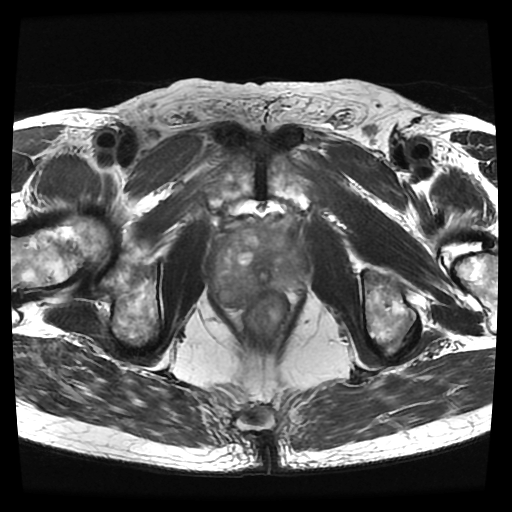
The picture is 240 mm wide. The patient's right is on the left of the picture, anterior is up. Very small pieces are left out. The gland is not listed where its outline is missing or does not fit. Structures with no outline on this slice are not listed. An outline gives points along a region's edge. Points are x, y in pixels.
Findings: Axial T2W image from a prostate MRI. Position of the prostate: outline 288,211 304,214 315,246 316,270 309,290 292,296 273,292 244,311 217,309 204,275 205,245 212,230 229,218. Periprostatic fat: outline 244,198 281,198 290,201 293,208 275,211 260,218 229,214 228,203. It is outlined anterior to the prostate. Anterior midline fat thickness: 9 mm. The lesion lies in the right posterior gland: outline 232,264 254,269 267,292 242,308 221,306 212,282 218,271. It measures 25 x 20 mm.